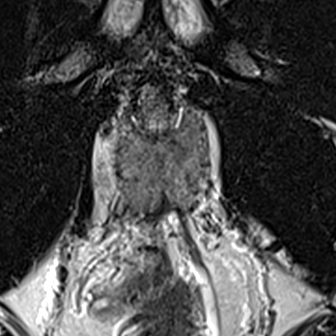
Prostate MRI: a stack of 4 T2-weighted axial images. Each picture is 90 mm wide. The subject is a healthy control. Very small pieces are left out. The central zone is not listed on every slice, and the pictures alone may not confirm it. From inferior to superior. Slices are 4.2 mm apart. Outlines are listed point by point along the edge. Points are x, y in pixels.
Picture 1. The peripheral zone is at outline 194,116 212,148 210,190 193,209 165,199 142,213 117,183 124,133 163,141.
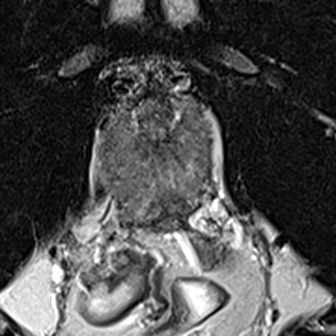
Picture 2. The transition zone is at outline 144,99 173,101 185,111 185,132 166,158 144,155 136,147 133,116.
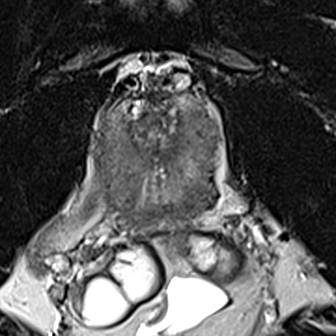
Picture 3. The transition zone is at outline 146,97 164,97 183,118 167,162 148,162 130,140 133,107.
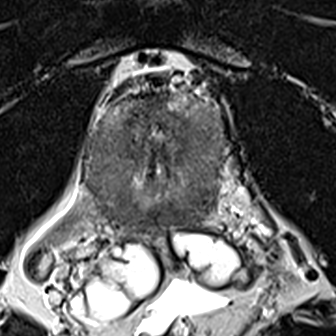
Picture 4. Transition zone: outline 149,110 172,110 189,120 191,156 141,159 122,145 130,121.
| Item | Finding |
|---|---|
| Gland | 35 x 37 mm (transverse x anteroposterior) on picture 4 |
| Transition zone | about 20% of the outlined gland |
| Peripheral zone | about 70% of the outlined gland |